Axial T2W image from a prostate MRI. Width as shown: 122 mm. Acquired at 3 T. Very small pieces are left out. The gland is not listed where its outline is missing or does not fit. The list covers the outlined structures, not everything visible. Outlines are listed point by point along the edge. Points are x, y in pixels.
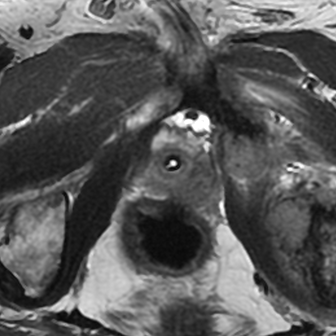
The slice passes through the prostate at the apex. The prostate gland is at outline 159,147 197,151 214,167 220,196 220,215 214,223 207,224 173,200 149,195 140,187 136,168 147,153. Periprostatic adipose tissue: outline 180,108 198,110 209,116 212,122 210,134 201,135 192,130 169,127 170,122 167,117. It lies anterior to the gland. Anterior midline fat thickness: 6 mm. The lesion is in the left side of the gland, at outline 187,156 198,157 210,170 215,192 213,215 205,215 191,204 179,201 170,192 170,183 189,165. Size on this slice: 23 x 16 mm. It takes up about 40% of the gland's cross-section.